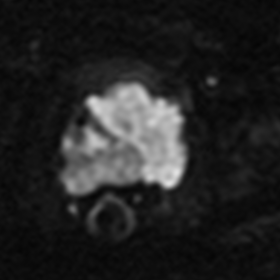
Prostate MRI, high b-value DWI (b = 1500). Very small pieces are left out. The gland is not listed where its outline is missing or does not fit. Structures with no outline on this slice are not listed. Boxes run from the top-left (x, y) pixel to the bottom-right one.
The prostate gland is at box (57, 75) to (192, 201). The lesion (left side of the gland, crossing the midline): box (84, 84) to (183, 183). It takes up about 50% of the gland's cross-section. Relative to the tissue around it, it is hyperintense.